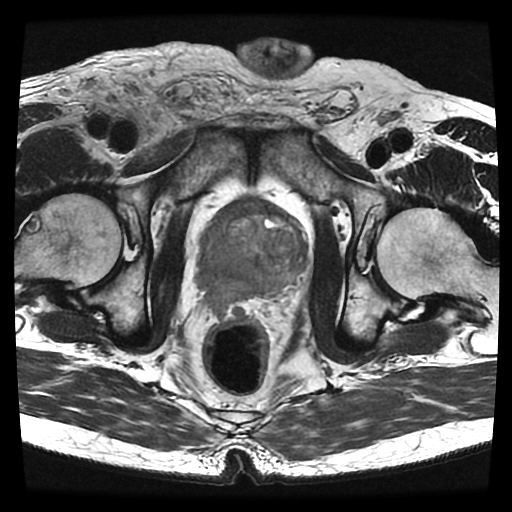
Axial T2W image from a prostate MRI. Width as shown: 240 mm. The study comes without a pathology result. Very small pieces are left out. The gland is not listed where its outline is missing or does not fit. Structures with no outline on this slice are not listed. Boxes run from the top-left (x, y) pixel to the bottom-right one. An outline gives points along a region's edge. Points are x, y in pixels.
{"level": "mid-gland", "prostate": "box (197, 198) to (306, 318)", "central gland": "box (226, 213) to (298, 273)", "periprostatic adipose tissue": "outline 265,175 289,185 306,202 313,218 315,279 307,306 303,311 290,314 286,312 282,303 282,295 301,279 308,259 307,239 300,221 290,211 261,195 247,194 220,206 204,227 195,265 196,279 202,298 190,311 183,324 173,327 173,309 182,284 184,245 196,203 229,177 236,178 243,185 249,186 254,185; anterior to and on both sides of the gland", "lesion": "right posterior peripheral zone; outline 215,240 221,250 258,285 255,293 235,301 223,314 211,305 201,277 205,244; 35 x 23 mm", "gland size": "51 x 56 mm (transverse x anteroposterior)", "central gland share": "about 35% of the gland's area"}